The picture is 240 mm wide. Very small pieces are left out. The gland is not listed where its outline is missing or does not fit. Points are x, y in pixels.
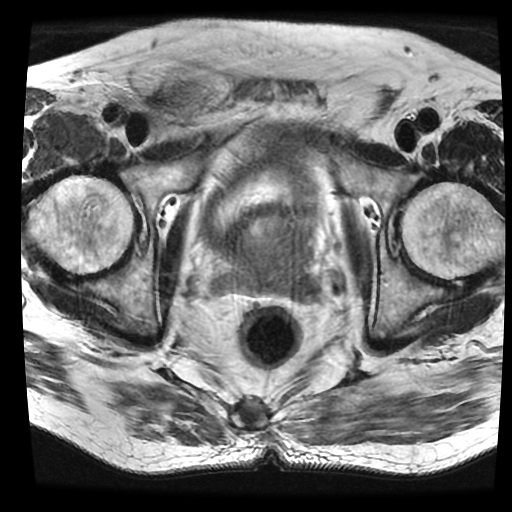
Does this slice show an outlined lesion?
Yes, one.
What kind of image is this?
Axial T2-weighted MRI of the prostate.
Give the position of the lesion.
(305, 290).
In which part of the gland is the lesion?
In the prostate region, left of the midline.